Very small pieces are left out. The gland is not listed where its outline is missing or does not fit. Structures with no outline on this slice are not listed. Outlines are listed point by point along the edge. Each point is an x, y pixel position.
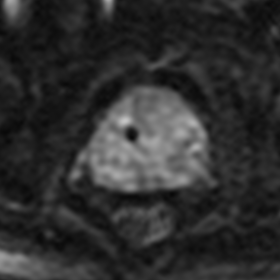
{"study": "Prostate MRI, high b-value DWI (b = 1500)", "prostate gland": "outline (133, 80) (175, 83) (214, 125) (214, 159) (204, 181) (169, 191) (108, 191) (81, 180) (78, 151) (84, 138) (100, 112)", "lesion": "none outlined"}